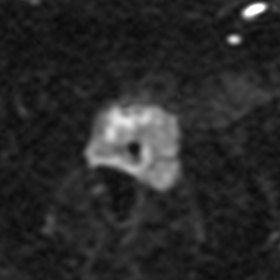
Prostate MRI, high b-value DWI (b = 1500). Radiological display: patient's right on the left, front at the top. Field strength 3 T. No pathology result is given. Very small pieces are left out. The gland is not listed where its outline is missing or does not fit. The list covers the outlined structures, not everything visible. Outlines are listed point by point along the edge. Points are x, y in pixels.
The prostate is at outline 121,92 138,92 186,109 190,153 176,187 146,187 85,161 91,125 101,108. The lesion lies in the right anterior gland, crossing the midline: outline 117,105 157,105 158,122 153,127 131,127 119,142 111,142 107,119. Relative to the tissue around it, it is hyperintense.